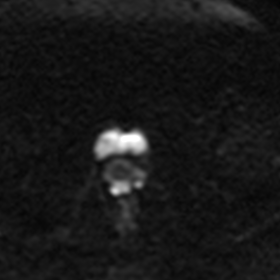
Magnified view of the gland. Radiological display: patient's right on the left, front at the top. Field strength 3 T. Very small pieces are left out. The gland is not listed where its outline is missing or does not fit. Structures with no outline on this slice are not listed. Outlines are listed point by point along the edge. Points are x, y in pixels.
- DWI of the prostate at b = 1500 s/mm², axial slice.
- Position of the prostate: outline (106, 123) (143, 128) (153, 138) (153, 154) (165, 167) (165, 181) (155, 201) (131, 206) (104, 206) (99, 201) (96, 173) (101, 159) (94, 153) (94, 135).
- Lesion 1 lies in the right anterior gland, crossing the midline: outline (106, 123) (143, 128) (153, 138) (153, 148) (146, 154) (119, 154) (112, 158) (97, 156) (94, 153) (94, 135). It takes up about 35% of the gland's cross-section. It is markedly hyperintense to the adjacent prostate tissue.
- Lesion 2 (posterior gland on both sides of the midline): outline (130, 163) (145, 163) (150, 166) (150, 189) (143, 194) (131, 192) (123, 199) (108, 196) (105, 191) (108, 183) (118, 177) (125, 179) (127, 166). It is markedly hyperintense to the adjacent prostate tissue.